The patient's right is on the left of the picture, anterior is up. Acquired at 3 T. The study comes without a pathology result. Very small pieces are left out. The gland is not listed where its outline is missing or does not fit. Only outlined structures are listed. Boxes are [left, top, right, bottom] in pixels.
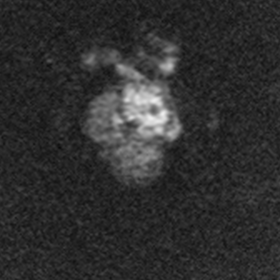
- Prostate MRI, high b-value DWI (b = 1500).
- Prostate: box [75, 70, 188, 149].
- The lesion is in the left side of the gland, crossing the midline, at box [117, 79, 180, 142]. It takes up about 40% of the gland's cross-section. It is markedly hyperintense to the adjacent prostate tissue.